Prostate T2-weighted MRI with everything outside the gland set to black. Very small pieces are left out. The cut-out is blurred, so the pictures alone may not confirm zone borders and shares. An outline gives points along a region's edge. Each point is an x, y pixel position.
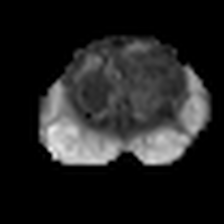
Picture 1. Central gland: outline 106,36 154,36 177,51 186,90 175,113 145,130 118,131 74,112 65,68 76,49.
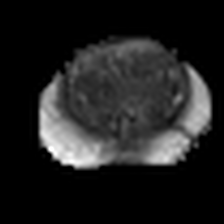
Picture 2. Central gland: outline 110,36 149,36 175,49 185,63 190,102 152,135 103,135 74,120 65,64 76,49.
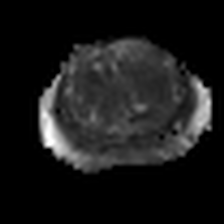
Picture 3. The central gland is at outline 110,36 145,36 167,49 185,76 185,112 176,130 150,147 95,148 61,120 61,64 75,45.
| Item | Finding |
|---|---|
| Central gland | about 55% of the outlined gland |